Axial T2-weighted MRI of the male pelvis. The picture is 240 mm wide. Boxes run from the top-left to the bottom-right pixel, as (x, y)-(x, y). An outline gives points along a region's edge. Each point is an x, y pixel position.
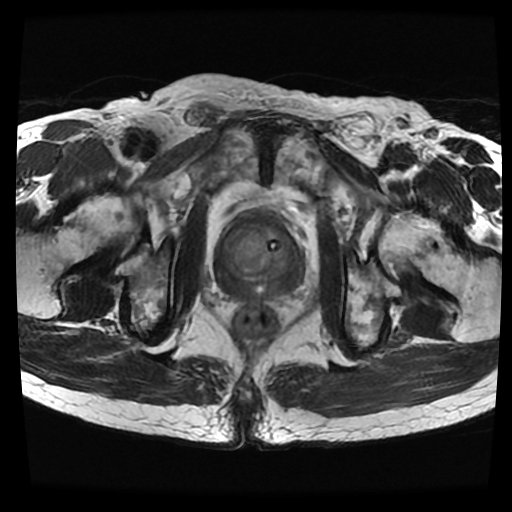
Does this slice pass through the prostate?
Yes.
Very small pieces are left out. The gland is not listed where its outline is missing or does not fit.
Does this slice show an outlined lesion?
Yes, one.
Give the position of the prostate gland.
(257, 256).
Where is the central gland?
(252, 251).
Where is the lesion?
(282, 286).
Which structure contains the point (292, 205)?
The periprostatic adipose tissue.
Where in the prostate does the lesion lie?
In the left posterior gland.
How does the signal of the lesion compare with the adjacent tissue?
Mildly hypointense.